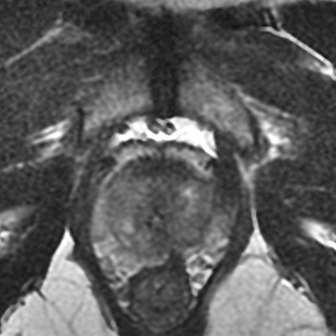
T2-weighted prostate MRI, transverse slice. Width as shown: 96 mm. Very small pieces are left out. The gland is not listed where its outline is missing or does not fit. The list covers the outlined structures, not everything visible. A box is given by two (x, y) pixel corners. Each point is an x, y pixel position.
Prostate: box (93, 141)-(240, 278). Position of the periprostatic fat: (199, 131). It lies anterior to the gland. The lesion (left side of the gland, crossing the midline): box (132, 179)-(219, 257). Size on this slice: 31 x 18 mm. It occupies about 25% of the gland on this slice. The gland measures 42 mm transverse by 39 mm anteroposterior on this slice.